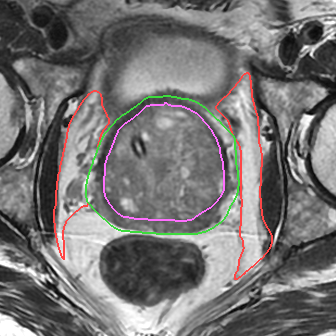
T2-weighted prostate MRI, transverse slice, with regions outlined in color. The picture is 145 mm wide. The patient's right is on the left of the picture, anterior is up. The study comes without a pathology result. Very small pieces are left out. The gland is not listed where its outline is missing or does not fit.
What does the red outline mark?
The periprostatic adipose tissue.
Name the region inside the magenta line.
The central gland.
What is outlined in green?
The prostate.
On this slice the prostate is 65 mm wide and 59 mm front to back. The central gland makes up about 70% of the gland's cross-section.